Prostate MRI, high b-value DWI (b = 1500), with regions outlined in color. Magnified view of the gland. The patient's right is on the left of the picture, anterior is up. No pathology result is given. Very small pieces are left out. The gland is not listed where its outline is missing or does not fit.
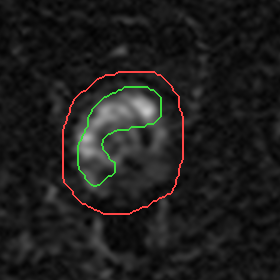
{"red": "prostate", "green": "a lesion in the right side of the gland, crossing the midline"}